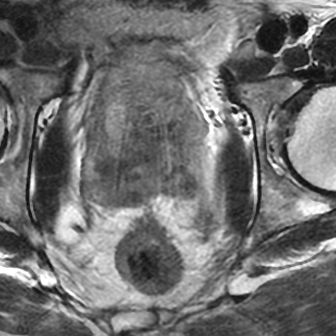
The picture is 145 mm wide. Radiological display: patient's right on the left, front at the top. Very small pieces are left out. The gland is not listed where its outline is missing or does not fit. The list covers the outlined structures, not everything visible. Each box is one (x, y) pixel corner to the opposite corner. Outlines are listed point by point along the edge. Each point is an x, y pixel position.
- Prostate MRI, axial T2-weighted image.
- This slice is at the mid-gland.
- The prostate is at box (77, 62) to (215, 218).
- The periprostatic fat appears in 2 pieces: outline 83,60 92,61 102,70 101,82 88,103 76,180 76,201 86,214 86,229 73,244 60,245 48,232 50,202 70,153 68,92 72,74; outline 210,65 218,65 237,123 238,176 227,222 217,219 213,213 213,192 222,153 221,137 213,114 191,82 193,70. It is outlined on both sides of the prostate. Fat-to-gland area ratio on this slice: about 0.4.
- The lesion lies in the posterior gland on both sides of the midline: box (81, 139) to (200, 212). It measures 52 x 29 mm. It takes up about 40% of the gland's cross-section.